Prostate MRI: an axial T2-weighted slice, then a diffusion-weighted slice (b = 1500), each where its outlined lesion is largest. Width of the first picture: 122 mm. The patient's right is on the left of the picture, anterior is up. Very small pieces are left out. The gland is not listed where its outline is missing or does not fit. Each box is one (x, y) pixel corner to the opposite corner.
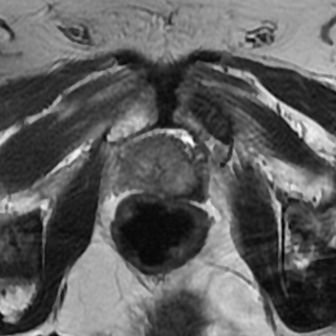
T2: lesion at box (154, 156) to (208, 204).
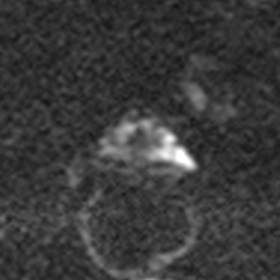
DWI: lesion at box (143, 121) to (205, 181).
The lesion outlined on T2 is in the left side of the gland and measures 20 x 17 mm. The lesion outlined on DWI is in the left side of the gland.